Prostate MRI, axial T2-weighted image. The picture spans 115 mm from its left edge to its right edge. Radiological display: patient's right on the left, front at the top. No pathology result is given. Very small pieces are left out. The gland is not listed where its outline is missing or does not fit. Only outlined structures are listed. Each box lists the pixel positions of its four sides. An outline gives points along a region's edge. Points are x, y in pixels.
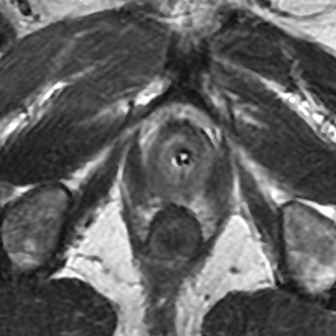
- The slice passes through the prostate at the apex.
- Prostate gland: box left=142, top=125, right=212, bottom=200.
- The periprostatic fat is at outline (168, 99) (188, 99) (206, 110) (218, 128) (220, 149) (215, 150) (207, 144) (191, 125) (161, 128) (143, 147) (137, 148) (138, 118) (157, 103). It is outlined anterior to the prostate. Anterior midline fat thickness: 9 mm.
- No lesion is outlined on this slice.